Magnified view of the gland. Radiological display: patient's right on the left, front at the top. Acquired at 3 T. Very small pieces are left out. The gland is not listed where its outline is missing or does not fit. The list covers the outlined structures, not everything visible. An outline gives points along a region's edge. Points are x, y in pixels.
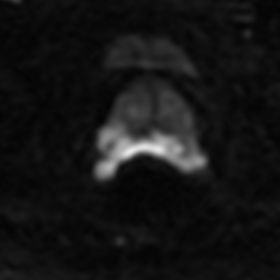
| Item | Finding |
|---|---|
| Study | Prostate MRI, high b-value DWI (b = 1500) |
| Prostate | outline 130,70 169,76 202,103 209,136 222,154 222,172 215,179 182,183 146,167 132,167 112,185 92,189 87,184 90,126 114,84 |
| Lesion | posterior gland on both sides of the midline; outline 112,115 126,116 138,128 176,128 208,154 211,166 205,172 178,172 134,157 116,175 92,172 98,128; about 40% of the gland's cross-section; markedly hyperintense to the adjacent tissue |